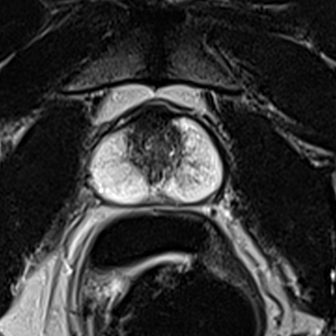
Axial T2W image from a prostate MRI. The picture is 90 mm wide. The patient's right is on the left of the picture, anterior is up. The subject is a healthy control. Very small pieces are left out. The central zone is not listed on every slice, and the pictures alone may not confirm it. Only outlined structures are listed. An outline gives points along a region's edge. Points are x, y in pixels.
- Peripheral zone: right part outline 124,124 133,124 126,154 148,180 148,189 139,202 115,204 92,190 92,154 108,133; left part outline 181,118 192,118 206,132 221,163 223,177 217,192 200,202 184,202 165,189 186,154 184,128 177,121.
- Transition zone: outline 164,123 183,128 183,166 167,184 152,186 125,149 135,129.
- Position of the anterior fibromuscular stroma: outline 153,116 169,116 171,120 156,127 141,127 136,123.
- The peripheral zone is hyperintense to the transition zone.